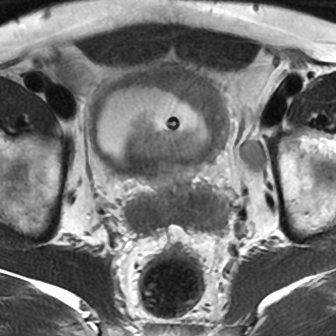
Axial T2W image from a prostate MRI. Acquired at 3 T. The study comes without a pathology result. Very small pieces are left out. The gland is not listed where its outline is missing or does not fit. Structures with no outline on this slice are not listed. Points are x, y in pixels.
- The lesion is in the prostate region, across the midline, at (205, 211).